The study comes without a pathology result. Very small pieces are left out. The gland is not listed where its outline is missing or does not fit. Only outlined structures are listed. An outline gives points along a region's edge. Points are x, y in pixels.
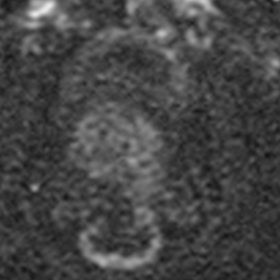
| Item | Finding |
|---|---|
| Study | DWI of the prostate at b = 1500 s/mm², axial slice |
| Prostate gland | outline (106, 102) (148, 104) (169, 122) (172, 155) (163, 194) (155, 208) (139, 209) (112, 200) (101, 184) (81, 175) (67, 152) (67, 133) (73, 121) |
| Lesion | none outlined |